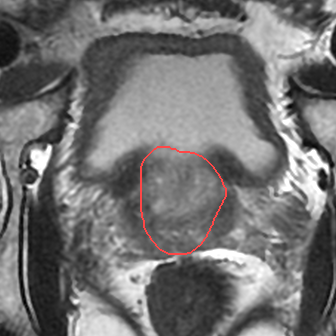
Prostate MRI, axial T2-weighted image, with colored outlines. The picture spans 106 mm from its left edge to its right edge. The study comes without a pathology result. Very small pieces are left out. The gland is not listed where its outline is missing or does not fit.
- Red: the prostate gland.
Level: base. On this slice the prostate is 26 mm wide and 33 mm front to back.